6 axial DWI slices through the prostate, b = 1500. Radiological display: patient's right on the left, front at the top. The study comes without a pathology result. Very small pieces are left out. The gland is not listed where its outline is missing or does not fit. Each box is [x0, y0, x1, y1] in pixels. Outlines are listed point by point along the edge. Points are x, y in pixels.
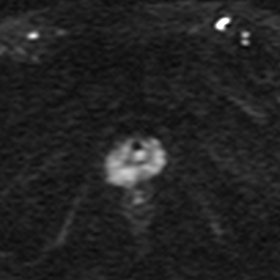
Picture 1. The prostate is at box [88, 123, 178, 210]. Lesion 1 (right side of the gland): box [99, 150, 143, 194].
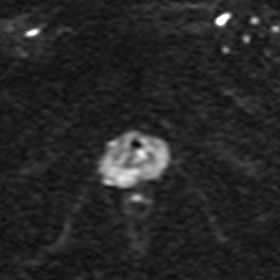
Picture 2. Prostate: box [79, 120, 181, 210]. Lesion 1 (right side of the gland, crossing the midline): box [90, 147, 148, 199].
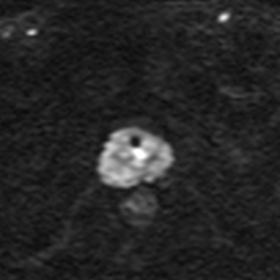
Picture 3. Position of the prostate: box [77, 117, 187, 210]. Lesion 1 is in the right side of the gland, crossing the midline, at box [90, 136, 154, 197].
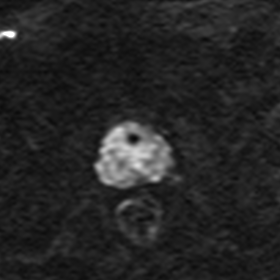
Picture 4. The prostate is at box [88, 114, 173, 191].
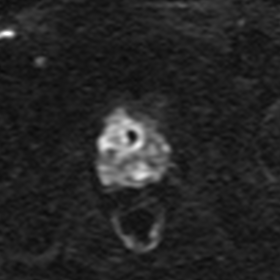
Picture 5. Prostate: box [88, 87, 178, 202]. Lesion 2 is in the gland on both sides of the midline, at outline 120,100 148,124 148,152 141,156 162,168 159,179 152,183 138,183 129,177 135,159 107,155 99,147 107,110.
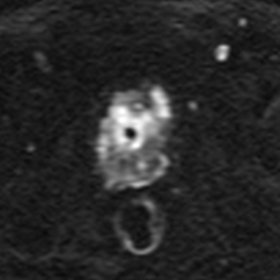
Picture 6. The prostate is at box [88, 70, 184, 197]. Lesion 2 (gland on both sides of the midline): box [105, 87, 170, 150].
- The prostate has its largest area on picture 6.
- Lesion 1 is in the right side of the gland, crossing the midline, on pictures 1 to 3, largest on picture 3; markedly hyperintense to the adjacent tissue on picture 3.
- Lesion 2: gland on both sides of the midline, outlined on pictures 5 to 6, largest on picture 5; markedly hyperintense to the adjacent tissue on picture 5.